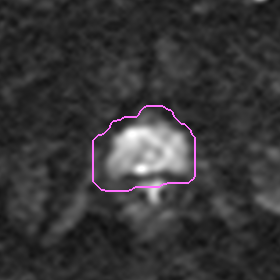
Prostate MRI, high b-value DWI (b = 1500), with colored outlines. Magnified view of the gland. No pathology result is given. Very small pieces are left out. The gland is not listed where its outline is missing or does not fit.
{"magenta": "prostate gland"}